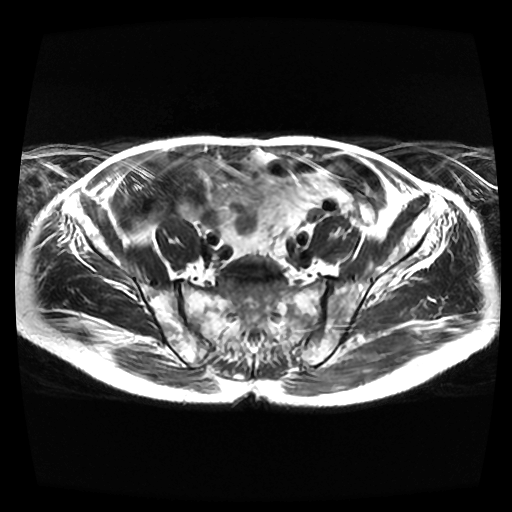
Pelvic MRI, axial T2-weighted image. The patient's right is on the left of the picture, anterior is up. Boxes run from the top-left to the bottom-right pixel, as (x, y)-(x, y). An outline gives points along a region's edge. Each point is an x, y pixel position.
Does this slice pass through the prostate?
This slice does not pass through the prostate. The slice lies above the base of the gland.